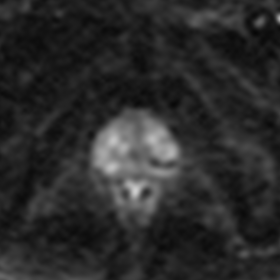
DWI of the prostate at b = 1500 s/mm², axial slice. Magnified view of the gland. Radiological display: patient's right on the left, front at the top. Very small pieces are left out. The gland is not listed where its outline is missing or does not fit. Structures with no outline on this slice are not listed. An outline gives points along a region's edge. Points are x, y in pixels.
The prostate is at outline (122, 102) (153, 102) (183, 129) (183, 175) (172, 186) (112, 186) (93, 177) (85, 147) (99, 122). This slice has no outlined lesion.